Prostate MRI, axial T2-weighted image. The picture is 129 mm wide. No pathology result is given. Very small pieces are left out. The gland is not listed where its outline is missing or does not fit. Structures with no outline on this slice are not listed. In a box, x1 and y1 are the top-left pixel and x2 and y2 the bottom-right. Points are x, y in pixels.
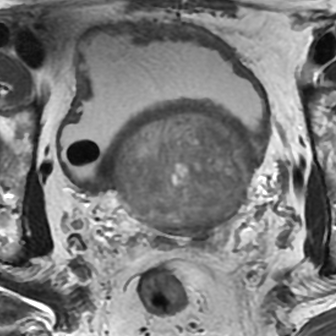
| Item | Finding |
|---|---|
| Level | base |
| Prostate gland | box x1=106 y1=109 x2=258 y2=241 |
| Central gland | (186, 175) |
| Lesion | none outlined |
| Gland size | 58 x 51 mm (transverse x anteroposterior) |